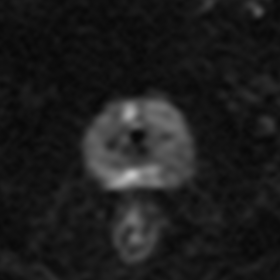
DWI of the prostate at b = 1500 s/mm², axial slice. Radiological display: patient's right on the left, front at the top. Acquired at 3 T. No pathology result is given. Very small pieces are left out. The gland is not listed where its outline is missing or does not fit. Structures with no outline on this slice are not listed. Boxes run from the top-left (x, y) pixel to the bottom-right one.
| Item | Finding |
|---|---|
| Prostate | box (79, 91) to (205, 201) |
| Lesion | right side of the gland, crossing the midline, in 2 parts on this slice; box (103, 161) to (167, 190); box (113, 98) to (147, 136); hyperintense to the adjacent tissue |